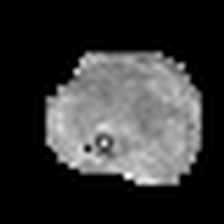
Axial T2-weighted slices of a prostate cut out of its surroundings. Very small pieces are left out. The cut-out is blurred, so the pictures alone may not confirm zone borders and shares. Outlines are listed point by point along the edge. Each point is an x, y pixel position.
Picture 1. Position of the peripheral zone (PZ): outline (59, 86) (68, 89) (74, 126) (92, 156) (107, 163) (152, 163) (176, 151) (193, 130) (199, 130) (201, 150) (189, 173) (176, 185) (138, 185) (118, 174) (83, 174) (59, 162) (46, 143) (46, 101).
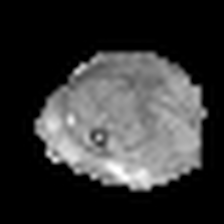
Picture 2. Peripheral zone (PZ): outline (59, 86) (66, 87) (63, 115) (74, 137) (88, 141) (105, 157) (118, 163) (151, 163) (159, 153) (200, 132) (201, 166) (166, 185) (135, 191) (123, 185) (104, 185) (75, 173) (66, 164) (53, 162) (35, 132) (35, 121) (46, 99).
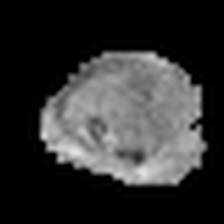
Picture 3. Peripheral zone (PZ): outline (48, 97) (56, 98) (58, 110) (82, 140) (89, 142) (94, 151) (118, 163) (130, 163) (166, 151) (182, 130) (199, 126) (206, 142) (201, 166) (177, 185) (126, 185) (110, 175) (94, 174) (59, 162) (41, 139) (41, 109).
About 70% of the outlined gland is central gland.